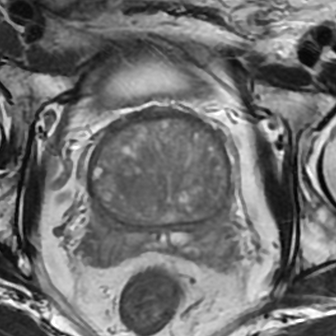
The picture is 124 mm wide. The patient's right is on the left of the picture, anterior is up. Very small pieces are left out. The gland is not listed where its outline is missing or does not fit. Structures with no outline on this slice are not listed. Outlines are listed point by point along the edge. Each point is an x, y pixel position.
{"study": "Axial T2-weighted MRI of the prostate", "prostate": "outline 150,109 202,117 228,147 232,202 205,227 177,235 122,231 90,208 85,165 92,144 117,118", "lesion": "right posterior gland, crossing the midline; outline 133,168 158,171 166,178 168,198 161,207 139,209 126,197 122,176; 18 x 15 mm"}